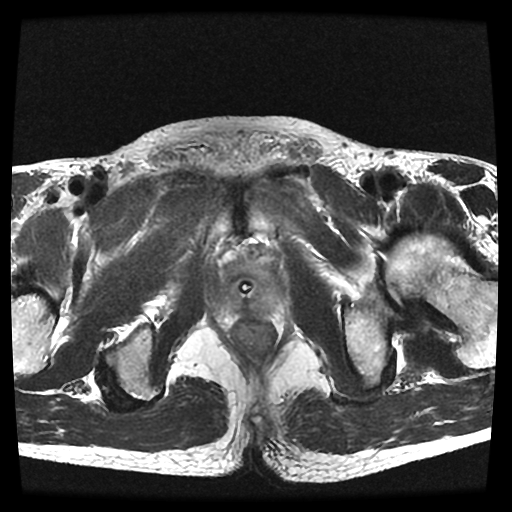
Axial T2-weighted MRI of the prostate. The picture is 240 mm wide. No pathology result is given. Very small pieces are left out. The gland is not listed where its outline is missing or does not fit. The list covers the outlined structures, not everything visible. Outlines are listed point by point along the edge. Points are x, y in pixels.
{"level": "apex", "prostate": "outline (234, 261) (273, 267) (278, 289) (266, 316) (233, 317) (222, 307) (218, 282) (223, 266)", "central gland": "outline (234, 272) (257, 275) (269, 290) (256, 310) (240, 311) (226, 299) (225, 283)", "periprostatic fat": "outline (249, 233) (270, 233) (279, 244) (286, 268) (288, 311) (276, 315) (278, 281) (273, 260) (238, 258) (219, 269) (219, 280) (213, 292) (219, 309) (208, 312) (200, 303) (200, 279) (206, 266) (207, 243) (216, 238); anterior to and on both sides of the gland; 11 mm thick in the anterior midline", "lesion": "none outlined"}